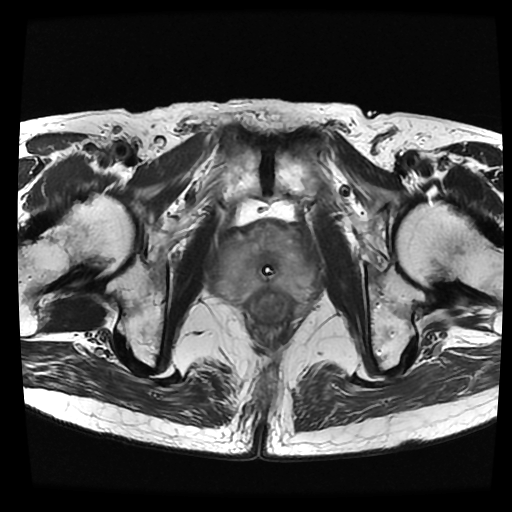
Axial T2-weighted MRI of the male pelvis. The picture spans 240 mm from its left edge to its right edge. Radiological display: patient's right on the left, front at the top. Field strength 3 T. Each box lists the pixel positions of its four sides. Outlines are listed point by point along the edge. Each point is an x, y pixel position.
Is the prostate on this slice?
Yes.
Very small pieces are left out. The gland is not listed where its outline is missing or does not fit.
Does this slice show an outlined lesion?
Yes, one.
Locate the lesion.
(238, 264).
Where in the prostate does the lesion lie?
In the right side of the gland.
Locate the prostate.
(269, 257).
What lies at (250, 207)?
The periprostatic adipose tissue.